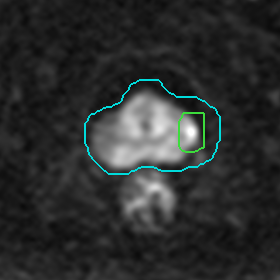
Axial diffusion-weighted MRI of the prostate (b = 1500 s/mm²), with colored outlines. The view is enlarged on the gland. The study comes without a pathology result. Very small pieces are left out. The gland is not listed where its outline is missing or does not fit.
{"cyan": "prostate", "green": "a lesion in the left side of the gland"}